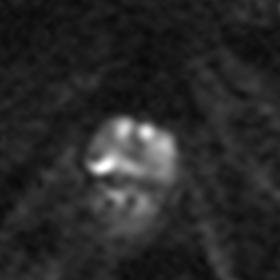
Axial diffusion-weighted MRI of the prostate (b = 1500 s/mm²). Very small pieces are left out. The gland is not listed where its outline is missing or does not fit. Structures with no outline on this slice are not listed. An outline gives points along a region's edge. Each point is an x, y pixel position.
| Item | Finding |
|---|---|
| Prostate gland | outline 107,103 148,103 185,132 189,178 183,187 87,191 74,186 69,173 74,148 90,116 |
| Lesion | right side of the gland, crossing the midline; outline 115,111 144,111 155,119 161,128 161,145 135,148 133,169 124,175 91,179 85,169 86,152 95,143 107,141 98,134 98,124; about 40% of the gland's cross-section; hyperintense to the adjacent tissue |